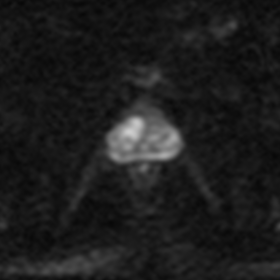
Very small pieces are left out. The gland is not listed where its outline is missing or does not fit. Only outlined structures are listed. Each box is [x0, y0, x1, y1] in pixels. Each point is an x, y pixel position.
{"study": "DWI of the prostate at b = 1500 s/mm², axial slice", "prostate": "box [103, 99, 186, 169]", "lesion": "right side of the gland; (128, 132); hyperintense to the adjacent tissue"}